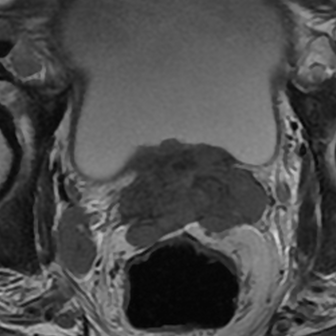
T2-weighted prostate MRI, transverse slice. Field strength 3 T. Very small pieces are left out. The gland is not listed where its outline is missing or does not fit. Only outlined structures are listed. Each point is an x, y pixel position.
Findings: The lesion (prostate region, across the midline): (172, 187).